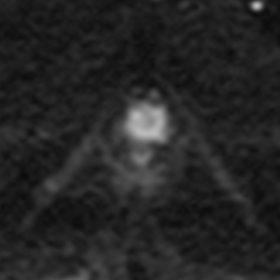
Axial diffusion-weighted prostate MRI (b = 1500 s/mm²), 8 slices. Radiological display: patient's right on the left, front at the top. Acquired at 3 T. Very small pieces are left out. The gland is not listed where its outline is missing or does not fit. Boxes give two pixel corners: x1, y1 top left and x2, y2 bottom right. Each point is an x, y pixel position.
Picture 1. Position of the prostate: box x1=117 y1=95 x2=182 y2=153.
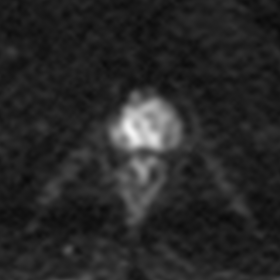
Picture 2. Position of the prostate: box x1=106 y1=85 x2=192 y2=163. Lesion 1 (right side of the gland): box x1=113 y1=115 x2=151 y2=153.
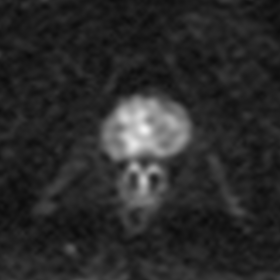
Picture 3. Prostate: box x1=89 y1=88 x2=195 y2=173. Lesion 1 (right side of the gland, crossing the midline): box x1=113 y1=122 x2=164 y2=159.
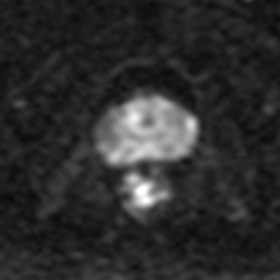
Picture 4. The prostate is at box x1=83 y1=81 x2=212 y2=177. Lesion 2 is in the left side of the gland, at (189, 125).
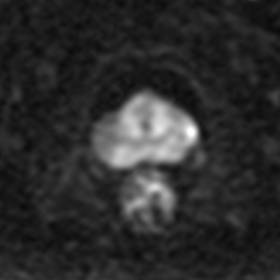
Picture 5. Prostate: box x1=86 y1=81 x2=219 y2=173. Lesion 2 is in the left side of the gland, at (191, 126).
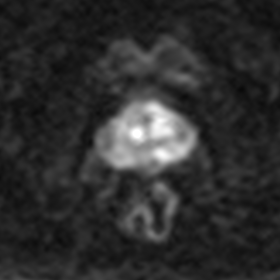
Picture 6. Prostate: box x1=79 y1=91 x2=216 y2=187.
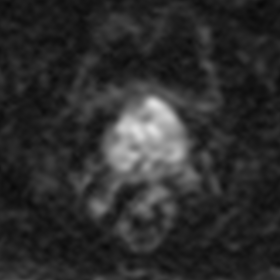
Picture 7. Prostate: box x1=96 y1=84 x2=205 y2=183. Lesion 3 (left anterior gland, crossing the midline): (160, 112).
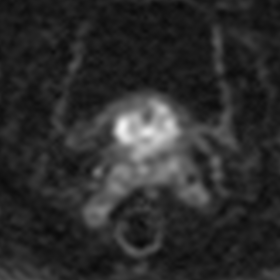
Picture 8. Position of the prostate: box x1=106 y1=88 x2=192 y2=166. Lesion 4 is in the right side of the gland, at (121, 126).
Summary: Lesion 1 is in the right side of the gland, crossing the midline, on pictures 2 to 3, largest on picture 3; hyperintense to the adjacent tissue on picture 3. Lesion 2 is in the left side of the gland, on pictures 4 to 5, largest on picture 5. Lesion 3: left anterior gland, crossing the midline, outlined on picture 7; hyperintense to the adjacent tissue. Lesion 4 is in the right side of the gland, on picture 8; hyperintense to the adjacent tissue.